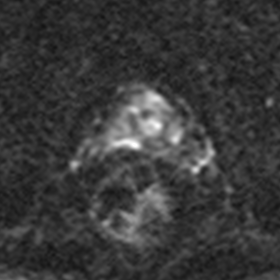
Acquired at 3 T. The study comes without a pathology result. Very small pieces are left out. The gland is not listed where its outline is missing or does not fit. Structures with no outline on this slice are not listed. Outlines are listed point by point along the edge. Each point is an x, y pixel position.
Axial diffusion-weighted MRI of the prostate (b = 1500 s/mm²). The prostate gland is at outline 128,74 152,74 170,82 197,109 200,135 195,150 184,161 164,164 148,159 117,159 103,149 102,101. The lesion (left side of the gland, crossing the midline): outline 144,80 161,86 186,117 186,138 174,152 159,145 161,123 136,104 136,87. It occupies about 25% of the gland on this slice. It is hyperintense to the adjacent prostate tissue.